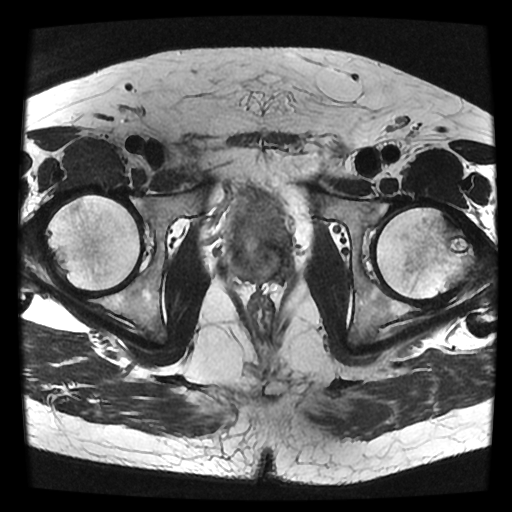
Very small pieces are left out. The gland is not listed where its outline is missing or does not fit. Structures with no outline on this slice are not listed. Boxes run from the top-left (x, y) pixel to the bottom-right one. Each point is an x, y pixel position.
{"study": "T2-weighted prostate MRI, transverse slice", "prostate gland": "box (222, 194) to (301, 289)", "periprostatic adipose tissue": "(223, 194); anterior to and on both sides of the gland; 0.8 times the gland's area", "lesion": "left side of the gland, crossing the midline, in 2 parts on this slice; box (236, 194) to (282, 225); box (261, 224) to (296, 283); about 45% of the gland's cross-section"}